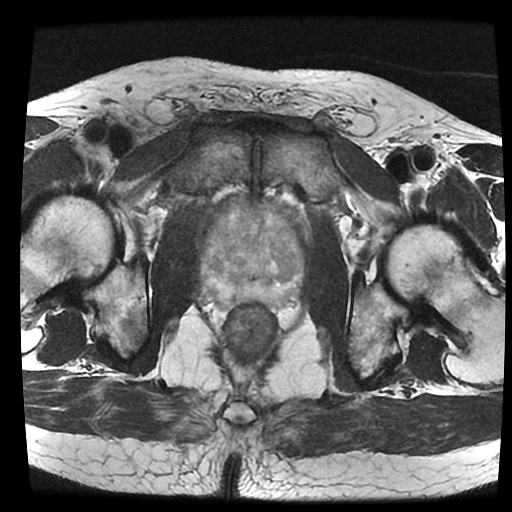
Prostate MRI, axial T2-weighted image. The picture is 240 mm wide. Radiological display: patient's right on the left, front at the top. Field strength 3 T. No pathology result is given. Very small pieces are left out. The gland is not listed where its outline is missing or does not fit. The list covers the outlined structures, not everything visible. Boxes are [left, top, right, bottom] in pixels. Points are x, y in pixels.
The prostate gland is at box [192, 193, 314, 310]. Central gland: (243, 244). Periprostatic fat, in 2 parts: (229, 187); (287, 193). It is outlined anterior to the prostate, on both sides of the midline, more on the left. The lesion (left central gland): (286, 263). It measures 22 x 13 mm. About 60% of the gland's area here is central gland.